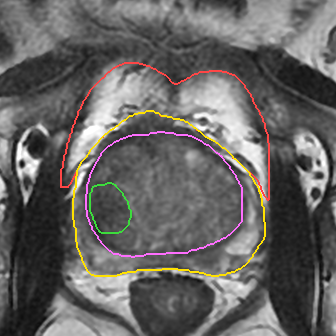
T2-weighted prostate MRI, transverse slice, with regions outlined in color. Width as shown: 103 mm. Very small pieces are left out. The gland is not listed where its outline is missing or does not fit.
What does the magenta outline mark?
The central gland.
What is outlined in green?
A lesion in the right posterior central gland.
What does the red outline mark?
The periprostatic fat.
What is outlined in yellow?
The prostate gland.
This slice is at the mid-gland. The lesion is hypointense to the adjacent prostate tissue. On this slice the prostate is 59 mm wide and 50 mm front to back.